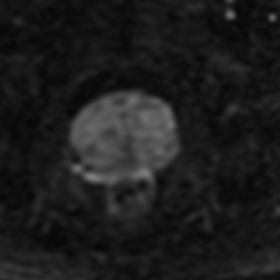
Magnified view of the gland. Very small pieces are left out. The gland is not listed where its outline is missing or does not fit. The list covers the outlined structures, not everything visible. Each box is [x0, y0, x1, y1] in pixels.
Findings: DWI of the prostate at b = 1500 s/mm², axial slice. Position of the prostate: box [59, 85, 187, 192]. No lesion is outlined on this slice.